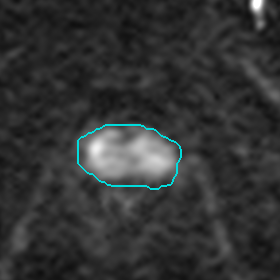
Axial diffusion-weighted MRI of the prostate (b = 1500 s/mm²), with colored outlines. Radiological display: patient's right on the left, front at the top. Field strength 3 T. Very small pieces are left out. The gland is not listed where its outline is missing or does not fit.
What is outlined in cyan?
The prostate.